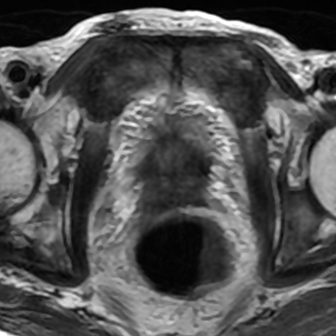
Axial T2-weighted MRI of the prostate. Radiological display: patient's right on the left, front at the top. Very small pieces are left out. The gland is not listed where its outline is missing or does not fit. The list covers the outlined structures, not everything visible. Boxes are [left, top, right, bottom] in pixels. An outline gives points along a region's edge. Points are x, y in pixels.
Findings: Position of the prostate gland: box [140, 134, 218, 216]. Periprostatic fat: outline 160,95 198,97 230,123 238,137 256,212 244,220 218,211 214,197 223,179 220,162 194,133 170,126 159,130 137,154 130,170 136,205 124,230 110,245 95,247 84,230 96,200 112,181 111,124 120,112. It is outlined anterior to and on both sides of the prostate. Fat-to-gland area ratio on this slice: about 1.9. The lesion (left anterior gland): box [183, 155, 213, 174]. Relative to the tissue around it, it is hypointense.